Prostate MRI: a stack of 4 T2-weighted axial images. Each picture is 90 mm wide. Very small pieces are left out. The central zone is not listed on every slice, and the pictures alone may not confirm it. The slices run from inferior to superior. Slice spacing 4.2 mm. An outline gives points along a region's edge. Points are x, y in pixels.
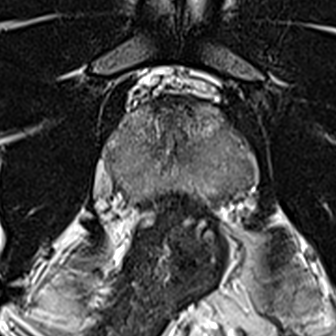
Picture 1. Position of the transition zone: outline (161, 108) (192, 110) (201, 122) (203, 144) (192, 164) (165, 163) (145, 145) (149, 113).
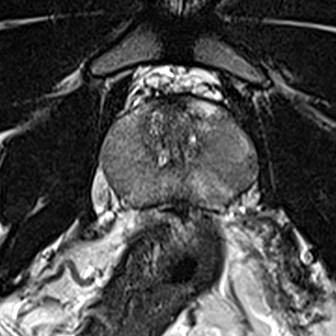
Picture 2. Transition zone: outline (156, 106) (181, 106) (204, 124) (204, 155) (186, 167) (156, 164) (140, 136).
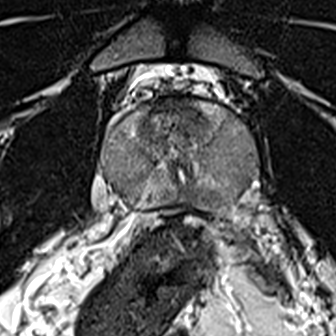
Picture 3. Transition zone: outline (184, 107) (203, 111) (212, 124) (208, 140) (197, 157) (153, 163) (135, 136) (138, 124) (164, 108).
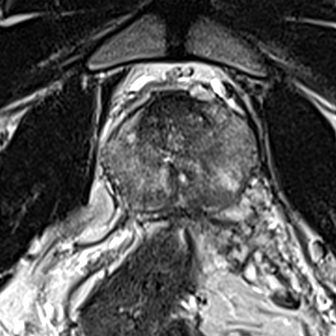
Picture 4. The transition zone is at outline (189, 110) (200, 110) (207, 117) (203, 157) (193, 172) (172, 174) (147, 156) (140, 146) (140, 131) (152, 114) (185, 114).
- Largest cross-section: about 43 x 30 mm (transverse x anteroposterior).
- About 25% of the outlined gland is transition zone.